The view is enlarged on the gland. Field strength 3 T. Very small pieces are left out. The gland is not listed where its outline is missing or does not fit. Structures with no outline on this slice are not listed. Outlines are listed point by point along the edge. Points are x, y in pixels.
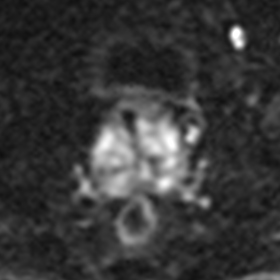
- Axial diffusion-weighted MRI of the prostate (b = 2000 s/mm²).
- Prostate: outline 121,88 173,91 190,108 200,143 200,182 179,212 150,212 140,206 109,209 89,202 82,192 82,140 108,98.
- No lesion is outlined on this slice.